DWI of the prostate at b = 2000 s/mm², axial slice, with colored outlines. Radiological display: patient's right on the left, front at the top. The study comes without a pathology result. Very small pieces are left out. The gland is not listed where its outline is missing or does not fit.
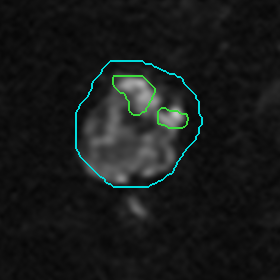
Outlines: Outlined in cyan: the prostate. Outlined in green: a lesion in the anterior gland on both sides of the midline, in 2 parts on this slice.
Relative to the tissue around it, the lesion is markedly hyperintense.